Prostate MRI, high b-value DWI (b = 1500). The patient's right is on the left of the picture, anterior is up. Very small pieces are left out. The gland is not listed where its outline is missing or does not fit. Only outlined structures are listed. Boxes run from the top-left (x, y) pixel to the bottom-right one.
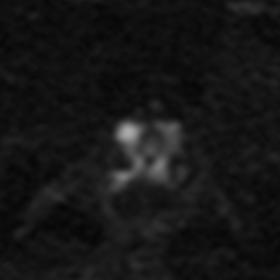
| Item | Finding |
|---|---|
| Prostate | box (100, 103) to (192, 182) |
| Lesion | right side of the gland; box (114, 117) to (151, 158); markedly hyperintense to the adjacent tissue |